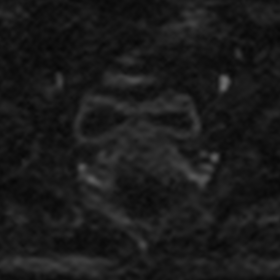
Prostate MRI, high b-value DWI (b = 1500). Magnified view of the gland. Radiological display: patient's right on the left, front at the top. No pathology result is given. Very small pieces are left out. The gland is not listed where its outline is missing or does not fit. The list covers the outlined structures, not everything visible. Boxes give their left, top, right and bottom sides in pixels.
Findings: Position of the prostate: box left=73, top=131, right=197, bottom=196. This slice has no outlined lesion.